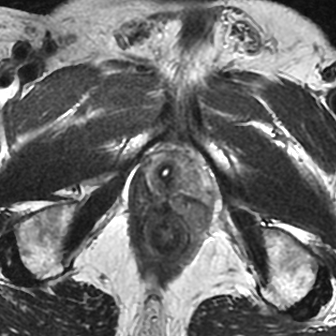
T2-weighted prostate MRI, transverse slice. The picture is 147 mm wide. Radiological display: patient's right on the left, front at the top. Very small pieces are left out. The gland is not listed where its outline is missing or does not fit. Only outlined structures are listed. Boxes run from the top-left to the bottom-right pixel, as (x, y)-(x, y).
This slice is at the apex. Prostate: box (135, 144)-(224, 239). The lesion (left posterior gland, crossing the midline): box (172, 191)-(212, 235). It measures 23 x 14 mm. Relative to the tissue around it, it is mildly hypointense.